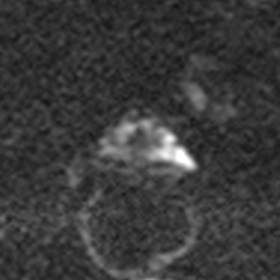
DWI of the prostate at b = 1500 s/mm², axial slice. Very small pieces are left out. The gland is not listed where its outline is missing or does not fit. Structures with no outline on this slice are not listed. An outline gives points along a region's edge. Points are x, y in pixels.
- The prostate is at outline (133, 91) (146, 91) (165, 103) (183, 106) (196, 119) (220, 158) (220, 182) (214, 189) (185, 192) (119, 178) (90, 160) (89, 140) (98, 119) (120, 97).
- The lesion (left side of the gland): outline (165, 121) (177, 124) (202, 155) (204, 177) (185, 181) (143, 162) (143, 143). It occupies about 25% of the gland on this slice. Relative to the tissue around it, it is markedly hyperintense.